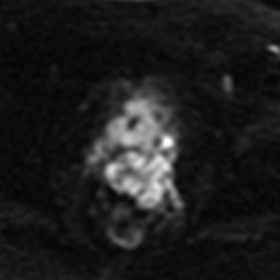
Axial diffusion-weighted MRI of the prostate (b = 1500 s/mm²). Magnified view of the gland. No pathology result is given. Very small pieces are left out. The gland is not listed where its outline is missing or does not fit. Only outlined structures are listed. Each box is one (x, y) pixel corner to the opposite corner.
Findings: The prostate is at box (82, 83) to (199, 223). The lesion lies in the gland on both sides of the midline: box (100, 120) to (189, 213). It takes up about 40% of the gland's cross-section. Relative to the tissue around it, it is hyperintense.